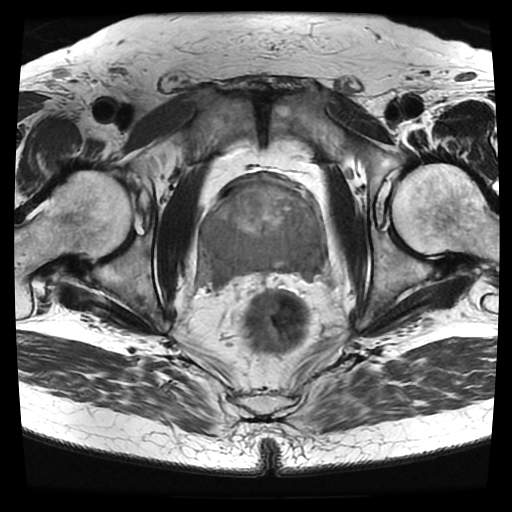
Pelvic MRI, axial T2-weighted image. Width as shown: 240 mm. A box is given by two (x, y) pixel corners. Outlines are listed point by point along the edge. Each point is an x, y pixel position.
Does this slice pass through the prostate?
Yes.
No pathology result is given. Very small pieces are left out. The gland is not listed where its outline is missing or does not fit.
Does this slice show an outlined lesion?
Yes, one.
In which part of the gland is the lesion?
In the posterior gland on both sides of the midline.
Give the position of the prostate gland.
(261, 223).
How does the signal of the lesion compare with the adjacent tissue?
Mildly hypointense.
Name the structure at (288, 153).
The periprostatic fat.
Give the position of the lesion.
(295, 243).
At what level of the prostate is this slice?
Mid-gland.